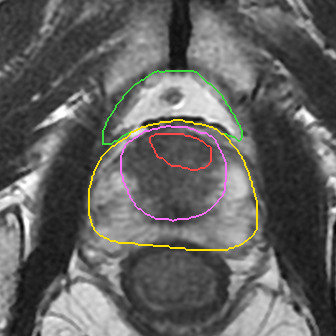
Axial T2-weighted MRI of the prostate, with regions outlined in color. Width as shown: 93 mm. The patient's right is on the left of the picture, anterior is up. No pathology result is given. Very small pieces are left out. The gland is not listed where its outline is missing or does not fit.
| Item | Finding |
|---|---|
| Magenta | central gland |
| Green | periprostatic adipose tissue |
| Yellow | prostate |
| Red | a lesion in the left anterior central gland, crossing the midline |
The slice passes through the prostate at the mid-gland. The gland measures 46 mm transverse by 35 mm anteroposterior on this slice. The central gland makes up about 50% of the gland's cross-section.